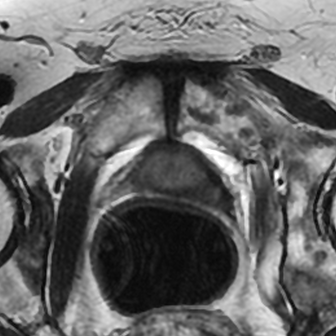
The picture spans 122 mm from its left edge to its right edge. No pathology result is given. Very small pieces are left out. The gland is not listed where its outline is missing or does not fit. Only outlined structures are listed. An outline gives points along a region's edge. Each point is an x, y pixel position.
T2-weighted prostate MRI, transverse slice. Prostate: outline (156, 141) (174, 141) (198, 150) (224, 178) (235, 219) (213, 213) (195, 199) (156, 193) (113, 195) (123, 173). Periprostatic adipose tissue, in 2 parts: outline (136, 135) (153, 136) (154, 139) (147, 149) (119, 176) (94, 208) (92, 193) (99, 170) (107, 157) (118, 146); outline (188, 130) (223, 144) (232, 156) (251, 167) (255, 206) (247, 234) (224, 179) (197, 150) (180, 144). It lies on both sides of the gland. The lesion (left side of the gland): outline (194, 160) (201, 160) (220, 181) (228, 196) (230, 215) (212, 209) (194, 194) (179, 192) (198, 172). Size on this slice: 24 x 14 mm. It occupies about 25% of the gland on this slice. Relative to the tissue around it, it is hypointense. The gland measures 45 mm transverse by 29 mm anteroposterior on this slice.